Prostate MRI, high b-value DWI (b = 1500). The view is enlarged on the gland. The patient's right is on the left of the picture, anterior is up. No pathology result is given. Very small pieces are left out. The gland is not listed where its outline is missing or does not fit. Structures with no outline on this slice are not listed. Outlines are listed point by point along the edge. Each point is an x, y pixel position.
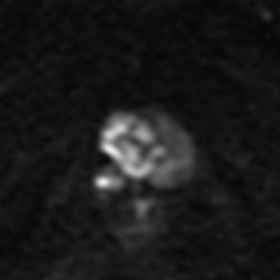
The prostate is at outline 118,108 173,112 193,132 197,172 188,184 166,197 141,189 92,189 98,137 106,117. The lesion (right side of the gland, crossing the midline): outline 118,117 145,117 146,125 164,152 164,171 159,184 124,181 110,185 100,180 117,164 117,158 103,144. It occupies about 45% of the gland on this slice. It is markedly hyperintense to the adjacent prostate tissue.